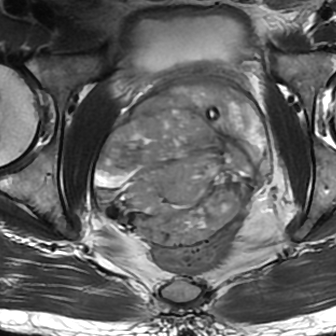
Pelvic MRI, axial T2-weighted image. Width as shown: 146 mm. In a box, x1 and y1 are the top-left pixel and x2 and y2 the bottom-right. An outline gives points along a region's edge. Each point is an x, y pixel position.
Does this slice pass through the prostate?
Yes.
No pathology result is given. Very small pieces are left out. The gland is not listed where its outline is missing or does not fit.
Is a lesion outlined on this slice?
Yes, one.
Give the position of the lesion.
Outline 173,89 194,97 217,127 248,142 253,153 252,199 219,233 184,247 164,246 122,229 97,200 103,153 113,136 142,100.
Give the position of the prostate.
Outline 176,79 212,80 246,96 270,130 270,151 260,190 233,227 205,246 168,252 134,240 97,216 92,184 106,137 139,97.
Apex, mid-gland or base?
Mid-gland.
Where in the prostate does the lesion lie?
In the gland on both sides of the midline.